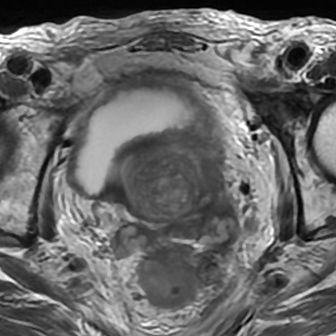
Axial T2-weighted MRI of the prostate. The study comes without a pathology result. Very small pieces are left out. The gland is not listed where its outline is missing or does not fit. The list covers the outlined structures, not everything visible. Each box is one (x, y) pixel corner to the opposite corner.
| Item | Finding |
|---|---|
| Level | base |
| Prostate | box (115, 131) to (219, 229) |
| Lesion | none outlined |